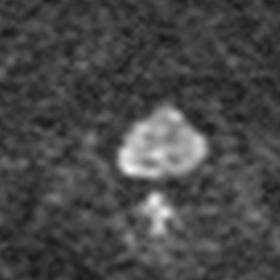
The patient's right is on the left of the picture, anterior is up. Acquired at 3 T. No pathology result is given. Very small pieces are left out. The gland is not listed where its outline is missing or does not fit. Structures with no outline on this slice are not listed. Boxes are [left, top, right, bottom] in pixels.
DWI of the prostate at b = 2000 s/mm², axial slice. Position of the prostate gland: box [110, 99, 205, 189]. This slice has no outlined lesion.